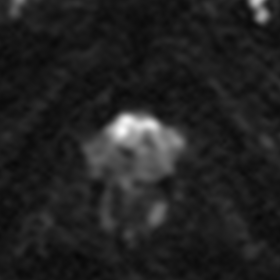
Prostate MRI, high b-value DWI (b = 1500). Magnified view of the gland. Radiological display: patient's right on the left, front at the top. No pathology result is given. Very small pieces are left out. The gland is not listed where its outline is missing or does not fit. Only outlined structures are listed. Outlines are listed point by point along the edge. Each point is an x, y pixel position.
Findings: Prostate gland: outline 123,90 161,90 172,98 181,121 198,139 198,159 189,172 160,187 92,187 80,182 69,148 90,126 90,113 101,98. The lesion lies in the anterior gland on both sides of the midline: outline 134,100 154,100 162,105 165,132 150,137 142,147 129,151 109,150 101,142 101,116. It occupies about 25% of the gland on this slice. Relative to the tissue around it, it is markedly hyperintense.